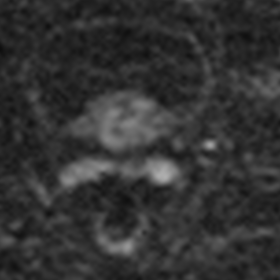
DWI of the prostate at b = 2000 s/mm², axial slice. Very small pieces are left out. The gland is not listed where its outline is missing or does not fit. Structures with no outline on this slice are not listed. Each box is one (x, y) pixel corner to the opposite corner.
Prostate: box (76, 91) to (179, 157). This slice has no outlined lesion.